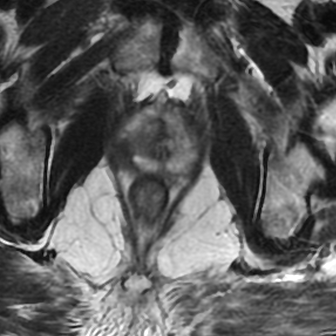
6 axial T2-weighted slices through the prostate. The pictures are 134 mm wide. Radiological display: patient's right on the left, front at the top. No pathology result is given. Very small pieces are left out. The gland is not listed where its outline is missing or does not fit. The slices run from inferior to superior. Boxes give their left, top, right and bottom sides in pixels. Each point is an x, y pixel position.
Picture 1, apex. Prostate: box left=103, top=96, right=205, bottom=178. The lesion lies in the right side of the gland: box left=110, top=120, right=161, bottom=175.
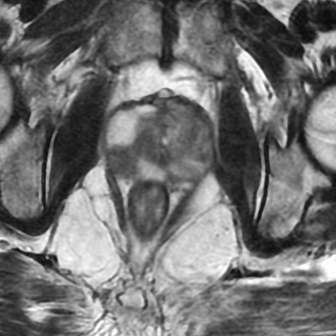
Picture 2, apex. Position of the prostate: box left=98, top=91, right=216, bottom=184. The lesion (right posterior peripheral zone): (123, 162).
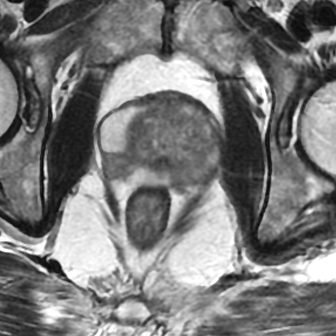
Picture 3, mid-gland. The prostate is at box left=97, top=89, right=225, bottom=188. The lesion is in the right posterior peripheral zone, at (118, 163).
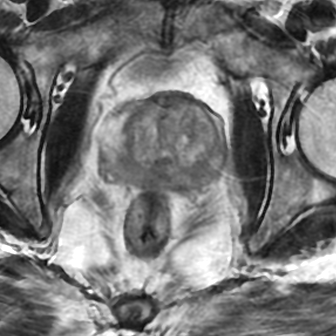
Picture 4, mid-gland. Prostate: box left=89, top=86, right=233, bottom=192. The lesion is in the right posterior peripheral zone, at (119, 170).
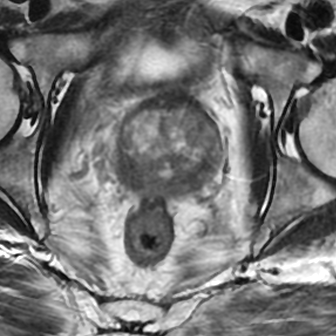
Picture 5, base. The prostate is at box left=106, top=93, right=225, bottom=201. The lesion is in the right posterior gland, at (131, 171).
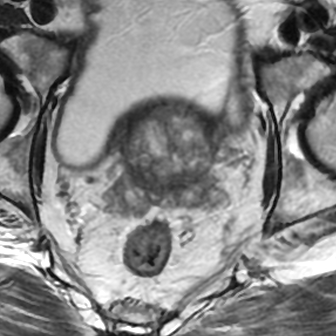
Picture 6, base. Prostate: box left=121, top=102, right=215, bottom=196.
- The gland measures 58 x 43 x 28 mm (transverse x anteroposterior x craniocaudal), with an outlined volume of about 35 mL.
- The lesion: right posterior gland, apex to base, outlined on pictures 1 to 5, about 3.8 mL; hypointense to the adjacent tissue on picture 2.